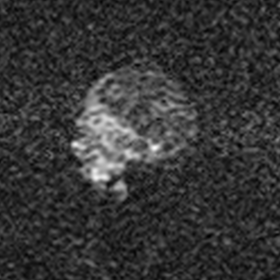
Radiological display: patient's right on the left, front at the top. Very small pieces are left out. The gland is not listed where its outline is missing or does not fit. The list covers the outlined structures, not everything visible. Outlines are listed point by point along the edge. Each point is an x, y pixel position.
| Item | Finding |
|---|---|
| Study | Axial diffusion-weighted MRI of the prostate (b = 1500 s/mm²) |
| Prostate gland | outline (144, 55) (172, 68) (193, 94) (200, 110) (202, 131) (177, 158) (144, 166) (111, 190) (87, 188) (69, 167) (64, 153) (75, 104) (87, 84) (105, 69) (123, 66) |
| Lesion | right posterior gland; outline (98, 87) (106, 91) (103, 101) (123, 123) (151, 136) (161, 150) (161, 158) (156, 161) (135, 166) (102, 185) (89, 181) (71, 158) (71, 139) (78, 128) (80, 105); about 40% of the gland's cross-section; markedly hyperintense to the adjacent tissue |